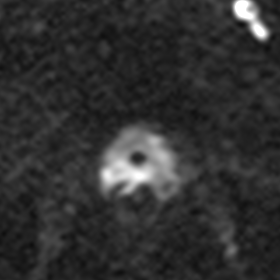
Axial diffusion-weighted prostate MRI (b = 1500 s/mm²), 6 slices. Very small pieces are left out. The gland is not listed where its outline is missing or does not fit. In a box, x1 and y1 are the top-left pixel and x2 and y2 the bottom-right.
Picture 1. Position of the prostate gland: box x1=93 y1=120 x2=188 y2=204.
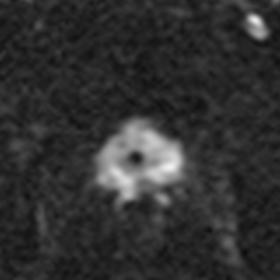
Picture 2. Prostate gland: box x1=90 y1=106 x2=195 y2=208.
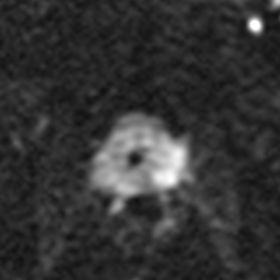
Picture 3. Prostate gland: box x1=83 y1=106 x2=198 y2=208. The lesion (left side of the gland): box x1=146 y1=134 x2=191 y2=190.
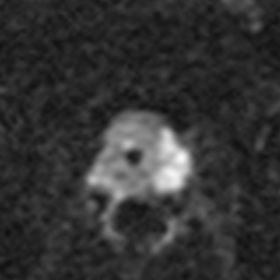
Picture 4. Position of the prostate gland: box x1=76 y1=96 x2=209 y2=211. The lesion is in the left side of the gland, at box x1=142 y1=124 x2=202 y2=201.
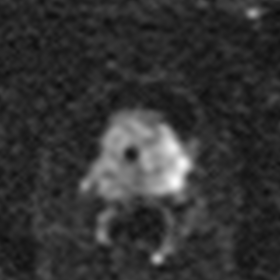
Picture 5. Prostate gland: box x1=69 y1=96 x2=205 y2=215. The lesion (left side of the gland): box x1=150 y1=117 x2=198 y2=194.
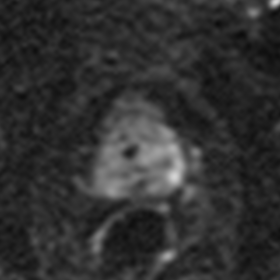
Picture 6. The prostate gland is at box x1=83 y1=85 x2=195 y2=211.
The lesion: left side of the gland, outlined on pictures 3 to 5, largest on picture 4; hyperintense to the adjacent tissue on picture 4.